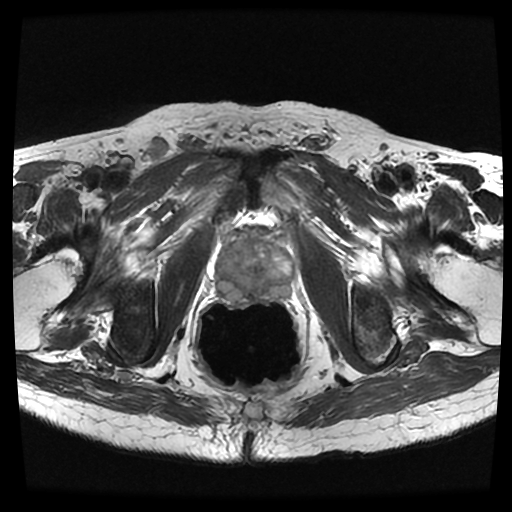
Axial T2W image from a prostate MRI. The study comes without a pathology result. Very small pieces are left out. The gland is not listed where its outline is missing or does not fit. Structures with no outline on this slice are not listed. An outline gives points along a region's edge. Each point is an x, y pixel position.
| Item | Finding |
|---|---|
| Level | apex |
| Prostate gland | outline 244,229 271,232 292,251 300,277 297,293 249,308 219,300 214,292 218,246 230,233 |
| Periprostatic fat | outline 257,207 269,207 276,210 280,226 256,222 247,223 240,227 232,226 232,218 238,212; anterior to the gland |
| Lesion | gland on both sides of the midline; outline 251,231 272,238 290,254 294,289 280,297 231,303 217,284 218,257 233,239; about 80% of the gland's cross-section |